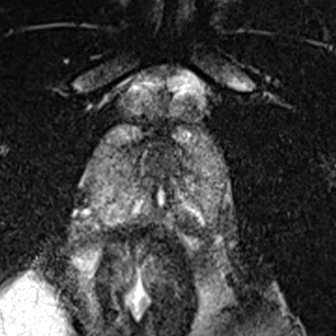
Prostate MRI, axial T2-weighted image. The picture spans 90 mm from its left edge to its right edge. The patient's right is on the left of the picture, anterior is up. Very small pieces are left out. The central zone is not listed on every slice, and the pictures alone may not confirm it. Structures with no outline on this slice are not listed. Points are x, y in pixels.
Findings: The peripheral zone (PZ) lies on both sides: on the right at (111, 194); on the left at (203, 201). Transition zone (TZ): (161, 165). Position of the anterior fibromuscular stroma (AFMS): (160, 130). The gland measures 37 mm transverse by 29 mm anteroposterior on this slice. The peripheral zone is hyperintense to the transition zone.